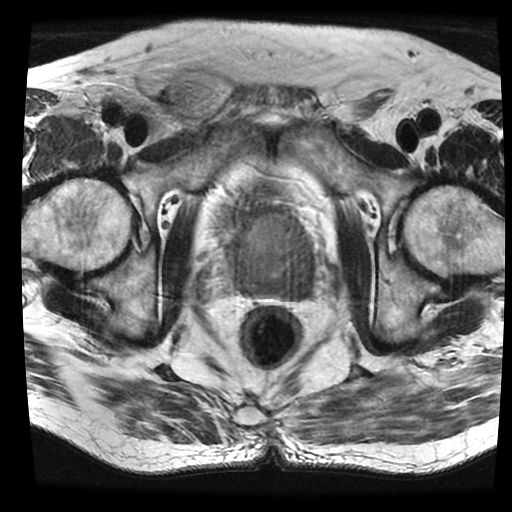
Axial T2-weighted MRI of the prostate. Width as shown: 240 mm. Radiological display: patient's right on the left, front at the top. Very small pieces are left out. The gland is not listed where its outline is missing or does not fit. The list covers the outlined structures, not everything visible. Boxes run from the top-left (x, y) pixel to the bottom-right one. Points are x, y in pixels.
Findings: The slice passes through the prostate at the base. The prostate gland is at box (219, 202) to (327, 309). The periprostatic adipose tissue is at (247, 182). It is outlined anterior to and on both sides of the prostate. Anterior midline fat thickness: 21 mm. Its area is about 1.2 times that of the gland on this slice. Lesion 1 lies in the left side of the gland: box (276, 226) to (320, 306). Size on this slice: 38 x 19 mm. It occupies about 30% of the gland on this slice. It is mildly hypointense to the adjacent prostate tissue. Lesion 2 lies in the right side of the gland: (250, 273). Size on this slice: 30 x 17 mm. Relative to the tissue around it, it is mildly hypointense. The gland measures 51 mm transverse by 50 mm anteroposterior on this slice.